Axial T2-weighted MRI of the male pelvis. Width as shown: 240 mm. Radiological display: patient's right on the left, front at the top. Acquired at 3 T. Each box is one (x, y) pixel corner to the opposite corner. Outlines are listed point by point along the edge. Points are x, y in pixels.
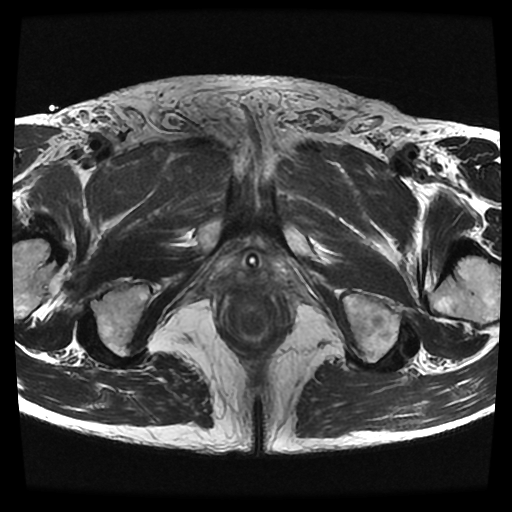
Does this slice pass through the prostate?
No. The slice lies below the apex of the gland.